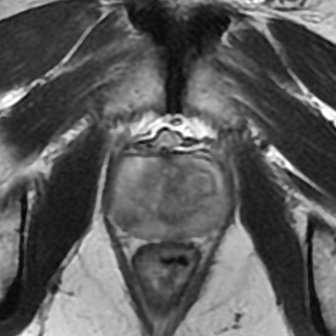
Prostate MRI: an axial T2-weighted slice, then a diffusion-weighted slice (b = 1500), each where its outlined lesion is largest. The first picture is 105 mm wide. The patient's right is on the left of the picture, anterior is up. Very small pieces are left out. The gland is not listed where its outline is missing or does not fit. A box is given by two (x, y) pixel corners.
T2: lesion at box (114, 207)-(143, 230).
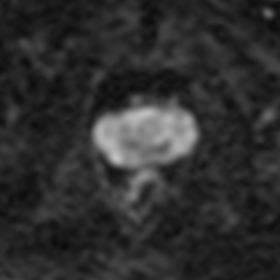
DWI: lesion at box (94, 106)-(194, 172).
The lesion outlined on T2 is in the right posterior peripheral zone and measures 10 x 7 mm. The lesion outlined on DWI is in the gland on both sides of the midline.